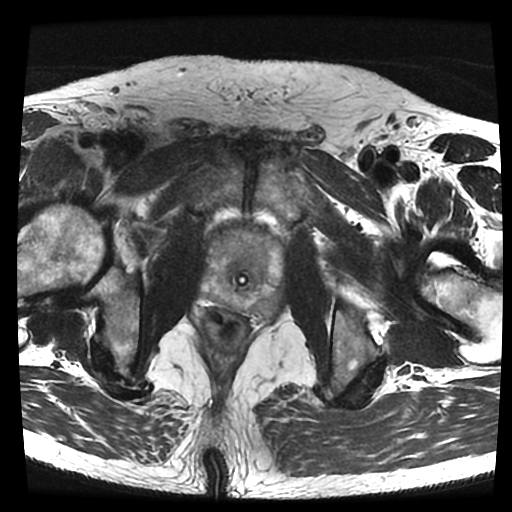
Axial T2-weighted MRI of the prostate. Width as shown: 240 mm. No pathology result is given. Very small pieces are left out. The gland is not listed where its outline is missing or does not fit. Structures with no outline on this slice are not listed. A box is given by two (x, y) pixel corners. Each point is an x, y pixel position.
Position of the prostate gland: box (195, 218)-(290, 319). Position of the central gland: (250, 270). Periprostatic fat: (270, 215). It lies anterior to the gland. The lesion is in the right anterior gland, at (228, 243). It measures 19 x 15 mm. On this slice the prostate is 45 mm wide and 47 mm front to back.